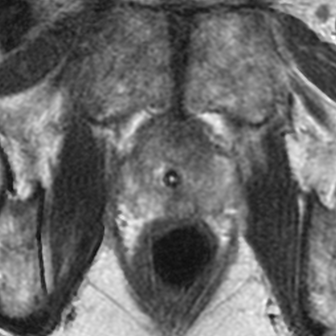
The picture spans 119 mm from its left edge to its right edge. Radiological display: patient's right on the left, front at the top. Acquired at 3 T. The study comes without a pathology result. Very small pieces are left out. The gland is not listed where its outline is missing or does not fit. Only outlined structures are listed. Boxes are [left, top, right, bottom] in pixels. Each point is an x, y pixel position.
T2-weighted prostate MRI, transverse slice. The prostate gland is at box [116, 107, 242, 222]. The periprostatic fat appears in 2 pieces: (118, 135); (229, 131). It lies on both sides of the gland. Fat-to-gland area ratio on this slice: about 0.3. The lesion is in the anterior gland on both sides of the midline, at box [154, 111, 212, 160]. It measures 22 x 17 mm. It is hypointense to the adjacent prostate tissue. The gland measures 45 mm transverse by 41 mm anteroposterior on this slice.